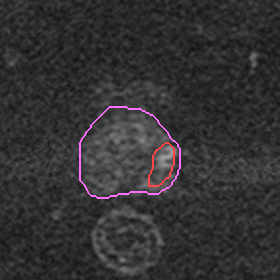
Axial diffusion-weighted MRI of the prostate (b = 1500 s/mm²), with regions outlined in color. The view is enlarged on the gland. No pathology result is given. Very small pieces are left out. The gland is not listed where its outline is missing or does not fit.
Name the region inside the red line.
A lesion in the left posterior gland.
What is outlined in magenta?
The prostate gland.
The lesion is hyperintense to the adjacent prostate tissue.